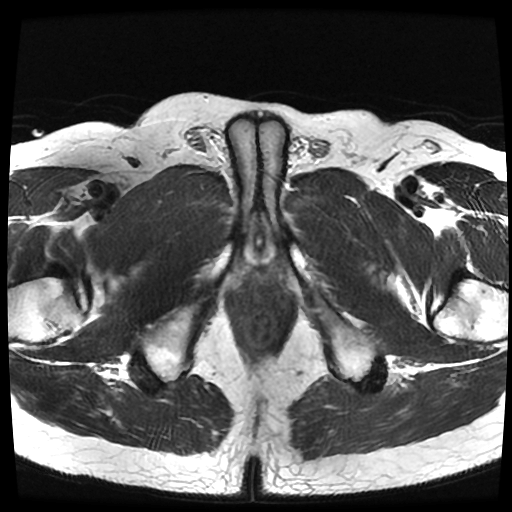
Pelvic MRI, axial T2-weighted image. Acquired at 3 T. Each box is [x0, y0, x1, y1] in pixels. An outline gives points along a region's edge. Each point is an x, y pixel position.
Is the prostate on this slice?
This slice does not pass through the prostate. The slice is inferior to the prostate apex.